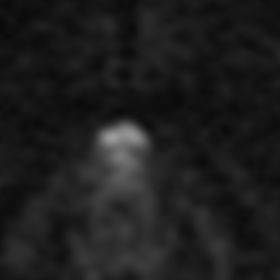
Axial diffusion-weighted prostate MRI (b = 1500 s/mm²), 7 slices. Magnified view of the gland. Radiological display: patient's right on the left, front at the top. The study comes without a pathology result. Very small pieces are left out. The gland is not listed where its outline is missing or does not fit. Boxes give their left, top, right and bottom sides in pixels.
Picture 1. Position of the prostate gland: box left=59, top=110, right=178, bottom=217. The lesion lies in the anterior gland on both sides of the midline: box left=97, top=121, right=146, bottom=158.
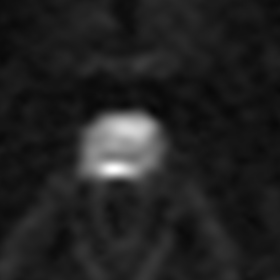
Picture 2. Position of the prostate gland: box left=70, top=94, right=178, bottom=201. The lesion (gland on both sides of the midline, in 2 parts on this slice): box left=97, top=110, right=162, bottom=148; box left=97, top=152, right=140, bottom=185.
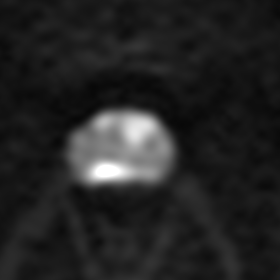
Picture 3. Prostate gland: box left=59, top=99, right=183, bottom=196. The lesion is in the gland on both sides of the midline, in 2 parts on this slice, at box left=81, top=153, right=146, bottom=191; box left=108, top=110, right=151, bottom=142.
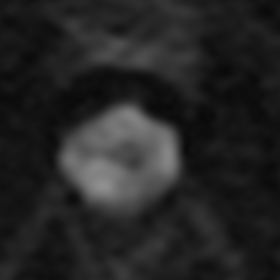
Picture 4. The prostate gland is at box left=54, top=94, right=183, bottom=223. The lesion lies in the right posterior gland, crossing the midline: box left=76, top=158, right=140, bottom=201.
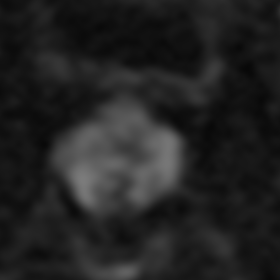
Picture 5. Position of the prostate gland: box left=54, top=88, right=189, bottom=223. The lesion (right posterior gland): box left=86, top=158, right=129, bottom=201.
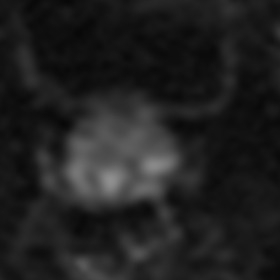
Picture 6. The prostate gland is at box left=54, top=83, right=194, bottom=212. The lesion (prostate region, mostly right of the midline): box left=86, top=158, right=135, bottom=201.
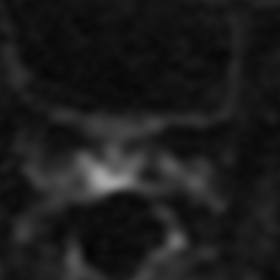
Picture 7. The lesion lies in the prostate region, mostly right of the midline: box left=65, top=142, right=156, bottom=207.
{"lesion": "gland on both sides of the midline; pictures 1 to 7, largest on picture 7"}